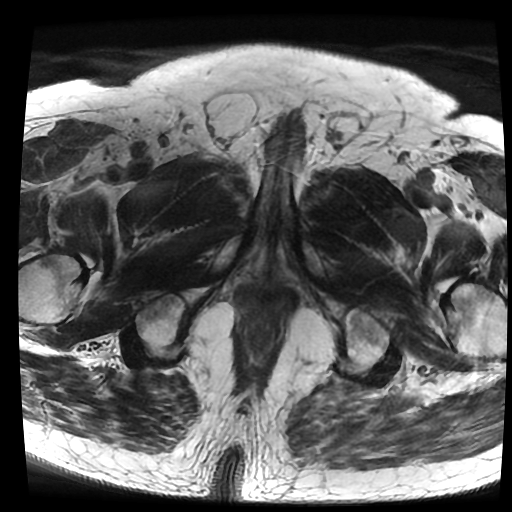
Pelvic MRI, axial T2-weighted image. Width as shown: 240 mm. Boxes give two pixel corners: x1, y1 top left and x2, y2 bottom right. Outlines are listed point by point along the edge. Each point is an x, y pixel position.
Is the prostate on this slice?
This slice does not pass through the prostate. The slice lies below the apex of the gland.